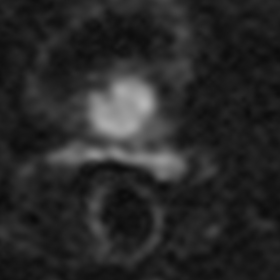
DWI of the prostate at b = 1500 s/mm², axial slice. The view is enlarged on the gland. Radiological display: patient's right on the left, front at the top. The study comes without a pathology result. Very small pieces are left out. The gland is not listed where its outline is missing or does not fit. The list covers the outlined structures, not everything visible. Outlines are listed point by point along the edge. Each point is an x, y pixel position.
The prostate is at outline 127,70 159,77 164,129 180,134 198,164 192,185 173,199 152,199 140,187 134,147 96,151 83,138 79,99. Lesion 1 is in the right anterior gland, crossing the midline, at outline 127,70 159,76 163,123 126,146 96,151 79,126 79,99. It occupies about 60% of the gland on this slice. Lesion 2 (left posterior gland): outline 168,131 180,133 199,173 185,193 152,199 136,179 136,160 143,146. It occupies about 35% of the gland on this slice.